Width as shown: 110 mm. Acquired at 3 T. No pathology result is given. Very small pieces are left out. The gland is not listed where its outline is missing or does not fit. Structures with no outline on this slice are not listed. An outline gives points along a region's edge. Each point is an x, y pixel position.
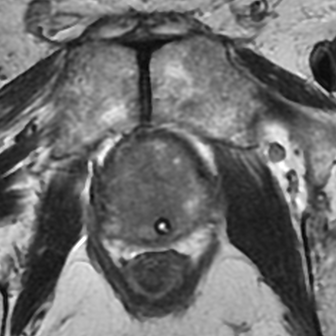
- T2-weighted prostate MRI, transverse slice.
- The slice passes through the prostate at the apex.
- Prostate: outline 129,133 175,136 207,172 210,216 181,244 136,250 100,224 97,175 112,144.
- Periprostatic fat: outline 147,117 176,118 199,130 211,144 211,163 217,176 203,164 192,147 174,137 160,134 130,134 121,140 116,140 108,148 104,159 85,189 86,207 82,207 78,196 76,173 94,144 120,127. It lies anterior to and on both sides of the gland.
- This slice has no outlined lesion.